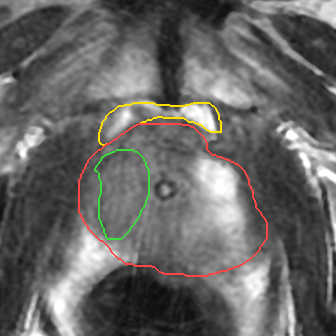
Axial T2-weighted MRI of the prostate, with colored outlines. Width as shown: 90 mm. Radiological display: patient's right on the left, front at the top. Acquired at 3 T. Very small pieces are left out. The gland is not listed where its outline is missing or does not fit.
{"yellow": "periprostatic adipose tissue", "red": "prostate", "green": "a lesion in the right side of the gland"}